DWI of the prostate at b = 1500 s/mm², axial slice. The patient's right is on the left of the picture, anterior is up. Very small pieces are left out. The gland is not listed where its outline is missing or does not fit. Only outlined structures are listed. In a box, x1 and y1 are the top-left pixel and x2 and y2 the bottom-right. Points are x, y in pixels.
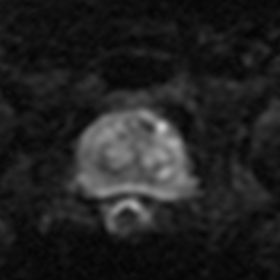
The prostate is at box x1=70 y1=104 x2=203 y2=206. The lesion is in the right anterior gland, at (110, 134).